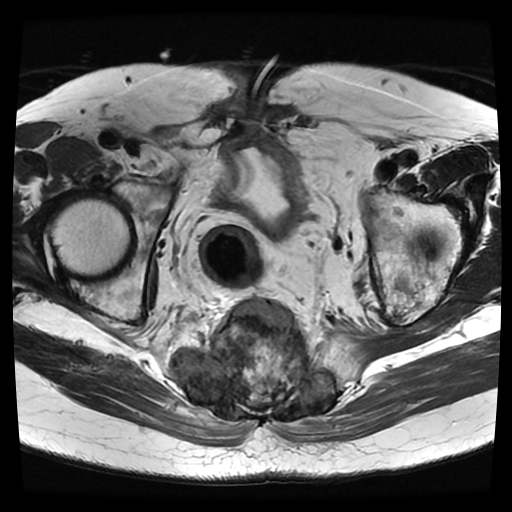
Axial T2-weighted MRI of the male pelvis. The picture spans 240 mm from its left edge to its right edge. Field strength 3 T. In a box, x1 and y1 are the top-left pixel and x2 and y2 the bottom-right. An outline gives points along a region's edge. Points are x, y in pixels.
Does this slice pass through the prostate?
This slice does not pass through the prostate. The slice is superior to the prostate base.